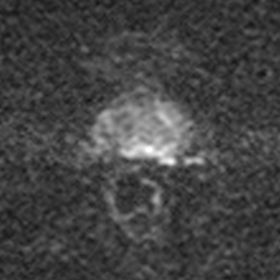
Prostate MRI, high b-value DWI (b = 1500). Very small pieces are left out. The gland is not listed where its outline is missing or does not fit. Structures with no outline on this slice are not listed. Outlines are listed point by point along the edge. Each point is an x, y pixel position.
- Position of the prostate gland: outline 145,69 182,79 203,98 216,149 202,173 187,178 158,176 150,170 101,170 78,159 76,120 127,76.
- The lesion is in the posterior gland on both sides of the midline, at outline 133,132 158,132 190,143 192,163 182,170 113,163 109,157 111,146. Relative to the tissue around it, it is hyperintense.